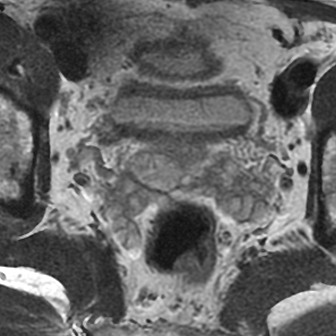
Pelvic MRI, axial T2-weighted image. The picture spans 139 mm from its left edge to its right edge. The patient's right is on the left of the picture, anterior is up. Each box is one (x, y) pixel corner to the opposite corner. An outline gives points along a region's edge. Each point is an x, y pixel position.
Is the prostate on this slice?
This slice does not pass through the prostate. The slice is superior to the prostate base.